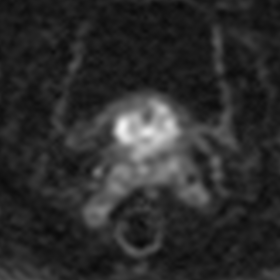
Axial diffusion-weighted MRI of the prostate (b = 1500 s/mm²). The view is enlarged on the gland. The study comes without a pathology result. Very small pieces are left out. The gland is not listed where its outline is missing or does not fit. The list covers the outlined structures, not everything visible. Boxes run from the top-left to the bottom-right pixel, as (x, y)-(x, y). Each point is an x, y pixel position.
{"prostate": "box (106, 88)-(192, 166)", "lesion": "right side of the gland; (121, 126); hyperintense to the adjacent tissue"}